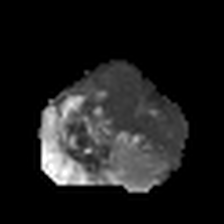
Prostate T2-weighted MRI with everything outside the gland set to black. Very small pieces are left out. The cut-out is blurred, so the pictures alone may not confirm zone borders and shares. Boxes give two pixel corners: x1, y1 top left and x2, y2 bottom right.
Picture 1. Position of the central gland: box x1=56 y1=60 x2=188 y2=167.
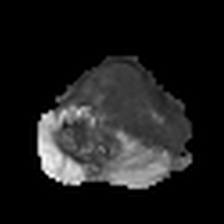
Picture 2. Position of the central gland: box x1=56 y1=56 x2=192 y2=167.
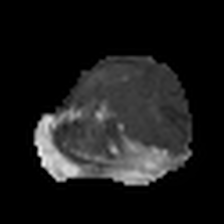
Picture 3. Position of the central gland: box x1=52 y1=56 x2=192 y2=171.
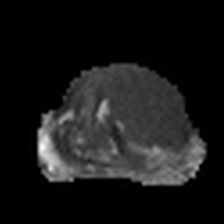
Picture 4. Position of the central gland: box x1=56 y1=63 x2=192 y2=171.
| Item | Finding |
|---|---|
| Central gland | about 75% of the outlined gland |